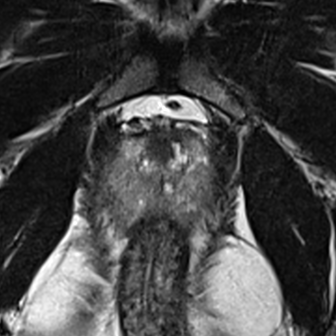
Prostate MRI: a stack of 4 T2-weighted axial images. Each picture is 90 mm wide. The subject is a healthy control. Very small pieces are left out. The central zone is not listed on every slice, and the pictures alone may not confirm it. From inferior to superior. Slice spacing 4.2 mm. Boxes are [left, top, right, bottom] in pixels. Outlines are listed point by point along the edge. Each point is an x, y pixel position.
Picture 1. Peripheral zone (PZ): right part box [109, 140, 154, 219]; left part box [172, 135, 213, 217].
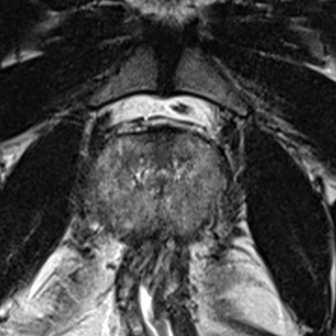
Picture 2. The peripheral zone (PZ) lies on both sides: on the right at box [92, 138, 159, 228]; on the left at outline 191,135 217,152 223,171 223,184 204,226 198,230 186,230 167,211 170,198 182,196 197,175 197,162 184,141.
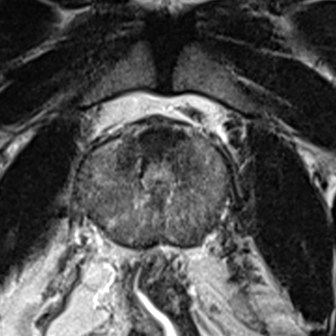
Picture 3. Peripheral zone (PZ): right part outline 108,140 124,141 120,174 130,190 145,205 161,210 161,224 142,228 129,241 111,235 92,220 81,194 87,157; left part outline 193,135 202,137 221,156 226,168 226,189 213,230 202,243 186,245 167,224 165,206 190,196 202,178 204,153 193,146.
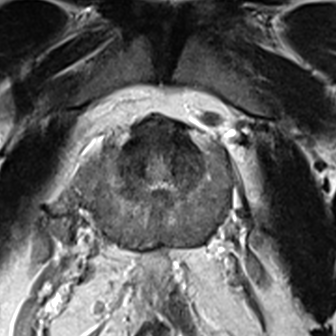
Picture 4. Position of the central zone (CZ): box [139, 185, 189, 213].
Summary: At its widest the gland measures about 39 mm transverse by 31 mm anteroposterior. The transition zone accounts for about 30% of the outlined gland volume.